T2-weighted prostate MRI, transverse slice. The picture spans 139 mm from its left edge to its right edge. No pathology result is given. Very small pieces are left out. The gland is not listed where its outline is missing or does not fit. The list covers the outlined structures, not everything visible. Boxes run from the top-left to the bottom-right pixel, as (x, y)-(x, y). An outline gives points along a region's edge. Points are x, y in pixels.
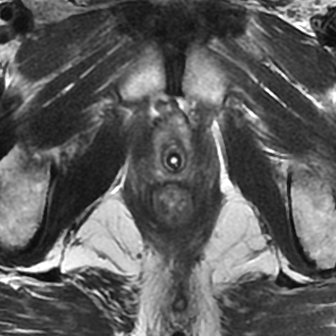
{"level": "apex", "prostate gland": "box (139, 109)-(204, 185)", "periprostatic fat": "outline (164, 87) (197, 98) (200, 103) (199, 117) (191, 119) (182, 112) (173, 109) (150, 116) (147, 110) (148, 95) (153, 90); anterior to the gland", "lesion": "none outlined"}